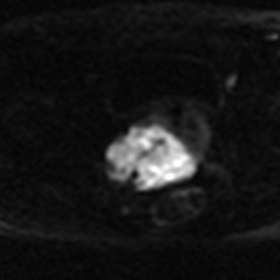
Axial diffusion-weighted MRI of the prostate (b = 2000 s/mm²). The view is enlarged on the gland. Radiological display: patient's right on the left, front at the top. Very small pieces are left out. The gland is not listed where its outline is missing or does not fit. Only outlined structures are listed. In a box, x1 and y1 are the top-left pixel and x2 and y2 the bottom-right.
- Position of the prostate gland: box x1=102 y1=108 x2=214 y2=195.
- The lesion lies in the gland on both sides of the midline: box x1=107 y1=122 x2=200 y2=190. It occupies about 60% of the gland on this slice.